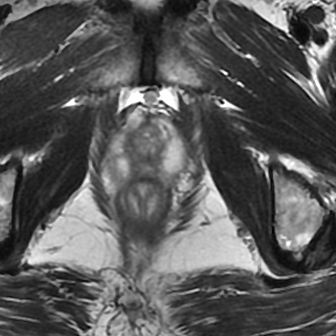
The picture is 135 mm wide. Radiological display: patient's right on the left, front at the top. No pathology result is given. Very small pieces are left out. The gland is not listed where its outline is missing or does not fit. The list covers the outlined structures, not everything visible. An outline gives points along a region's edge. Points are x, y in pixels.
{"study": "Prostate MRI, axial T2-weighted image", "level": "apex", "prostate": "outline 140,106 174,114 191,164 169,192 141,183 116,194 106,173 107,145 112,129", "central gland": "outline 146,120 158,125 166,138 167,148 158,157 140,158 133,149 133,130", "periprostatic fat": "outline 125,83 185,84 191,102 188,107 181,105 181,115 164,109 138,108 116,116 120,89; anterior to the gland; 10 mm thick in the anterior midline", "lesion": "right peripheral zone; outline 132,130 134,133 133,147 136,153 142,158 154,160 152,168 132,169 126,163 121,145 125,135; 17 x 10 mm; mildly hypointense to the adjacent tissue", "central gland share": "about 20% of the gland's area"}